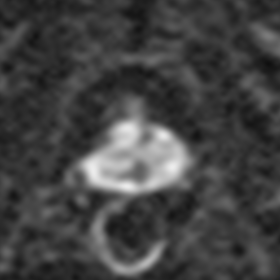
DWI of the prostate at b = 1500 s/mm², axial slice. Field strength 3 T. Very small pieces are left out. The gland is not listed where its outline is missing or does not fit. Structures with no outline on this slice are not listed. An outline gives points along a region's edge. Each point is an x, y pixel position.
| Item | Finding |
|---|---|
| Prostate | outline 110,113 163,113 191,126 191,184 163,202 74,193 58,177 63,156 |
| Lesion | none outlined |